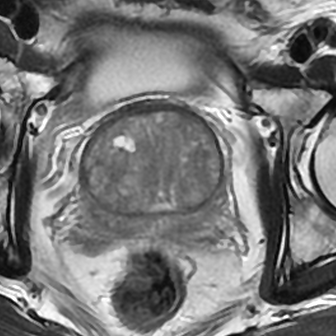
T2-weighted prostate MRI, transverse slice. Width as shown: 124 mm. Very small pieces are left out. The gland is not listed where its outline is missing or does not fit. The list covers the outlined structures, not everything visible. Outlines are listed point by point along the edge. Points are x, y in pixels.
The slice passes through the prostate at the mid-gland. Prostate gland: outline (151, 110) (196, 117) (221, 154) (222, 204) (203, 236) (102, 234) (81, 215) (81, 166) (93, 134) (113, 117). Position of the central gland: outline (154, 114) (183, 115) (206, 136) (218, 164) (212, 193) (197, 206) (163, 214) (103, 204) (88, 180) (95, 139) (113, 122). The periprostatic adipose tissue is at outline (147, 90) (189, 92) (249, 115) (258, 157) (258, 247) (252, 255) (244, 252) (236, 231) (224, 165) (216, 146) (205, 128) (183, 113) (131, 113) (99, 127) (82, 154) (70, 204) (52, 218) (44, 211) (40, 197) (44, 167) (63, 135) (84, 113). It is outlined anterior to and on both sides of the prostate. No lesion is outlined on this slice. The central gland makes up about 65% of the gland's cross-section.